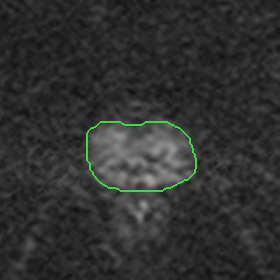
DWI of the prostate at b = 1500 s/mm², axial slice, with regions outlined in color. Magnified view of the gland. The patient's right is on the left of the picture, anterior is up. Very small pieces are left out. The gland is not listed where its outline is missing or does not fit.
- Green: the prostate gland.